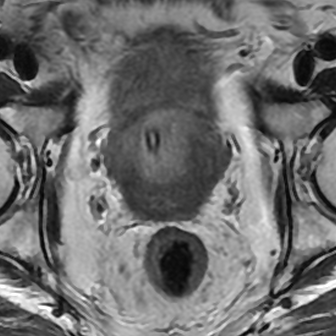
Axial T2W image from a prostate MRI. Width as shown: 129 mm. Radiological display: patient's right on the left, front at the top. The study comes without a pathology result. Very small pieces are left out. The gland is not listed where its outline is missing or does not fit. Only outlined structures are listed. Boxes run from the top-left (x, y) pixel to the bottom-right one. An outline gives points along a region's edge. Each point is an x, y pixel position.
This slice is at the base. Prostate gland: box (99, 101) to (241, 226). The periprostatic adipose tissue appears in 2 pieces: outline 88,84 110,111 109,126 94,144 95,160 128,225 106,241 99,287 84,293 65,267 63,250 74,107; outline 229,75 245,81 251,89 263,118 265,145 273,166 273,210 279,240 265,275 257,271 257,252 248,238 230,222 213,215 233,190 243,163 236,130 218,118 210,105 210,92. It is outlined on both sides of the prostate. The lesion (prostate region, across the midline): outline 202,139 227,143 235,152 232,167 203,212 184,220 157,221 133,210 122,188 122,163 132,162 151,183 173,182 193,172 194,152. It measures 45 x 28 mm. It takes up about 40% of the gland's cross-section. It is hypointense to the adjacent prostate tissue.